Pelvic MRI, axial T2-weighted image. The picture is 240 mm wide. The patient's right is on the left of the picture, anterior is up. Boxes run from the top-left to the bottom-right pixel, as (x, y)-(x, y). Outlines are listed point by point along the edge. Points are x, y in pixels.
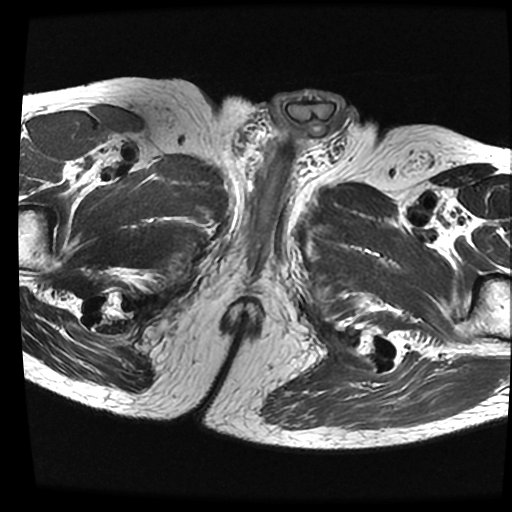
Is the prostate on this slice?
This slice does not pass through the prostate. The slice is inferior to the prostate apex.